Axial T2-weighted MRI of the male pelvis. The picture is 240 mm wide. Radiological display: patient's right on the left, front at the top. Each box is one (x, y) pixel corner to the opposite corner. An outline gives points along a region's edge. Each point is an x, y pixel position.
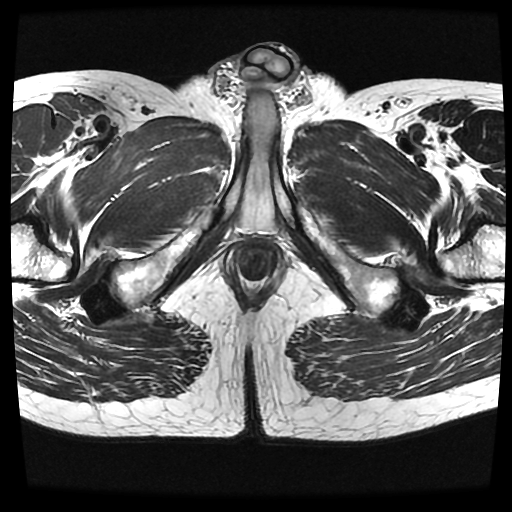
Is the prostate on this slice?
This slice does not pass through the prostate. The slice lies below the apex of the gland.